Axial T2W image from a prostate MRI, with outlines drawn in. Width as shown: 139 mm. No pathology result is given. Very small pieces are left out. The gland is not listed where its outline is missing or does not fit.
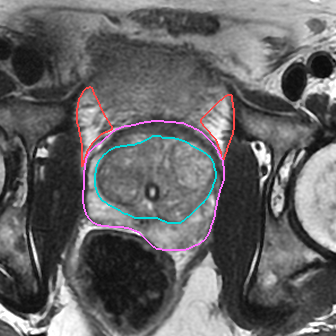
- Cyan: the central gland.
- Red: the periprostatic fat.
- Outlined in magenta: the prostate.
On this slice the prostate is 58 mm wide and 52 mm front to back. About 60% of the gland's area here is central gland.